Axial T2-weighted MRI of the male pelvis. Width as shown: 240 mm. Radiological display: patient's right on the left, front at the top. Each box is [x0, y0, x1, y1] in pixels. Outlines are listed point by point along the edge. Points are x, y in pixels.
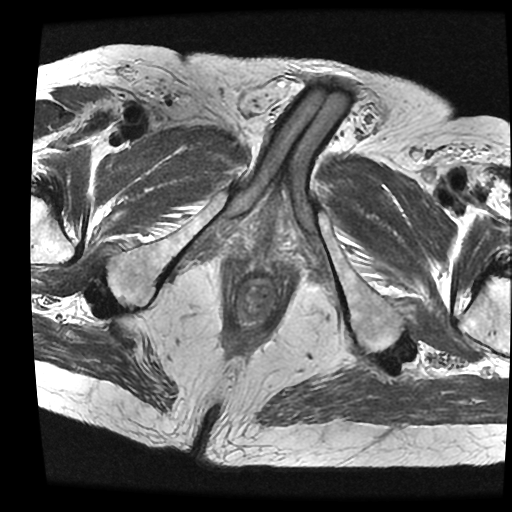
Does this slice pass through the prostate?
No. The slice is inferior to the prostate apex.